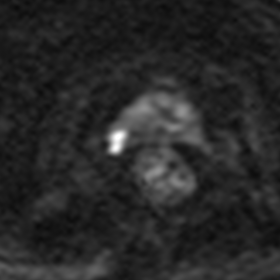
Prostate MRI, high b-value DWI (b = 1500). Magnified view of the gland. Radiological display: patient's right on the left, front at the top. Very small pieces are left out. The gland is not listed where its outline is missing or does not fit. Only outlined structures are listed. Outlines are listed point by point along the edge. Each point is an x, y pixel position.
- Position of the prostate gland: outline 149,77 178,80 210,102 217,149 212,155 109,179 95,169 80,142 84,119 99,97.
- The lesion lies in the right side of the gland, crossing the midline: outline 125,107 154,111 174,124 185,125 186,140 181,145 134,155 117,165 101,161 98,125 112,111. It occupies about 35% of the gland on this slice.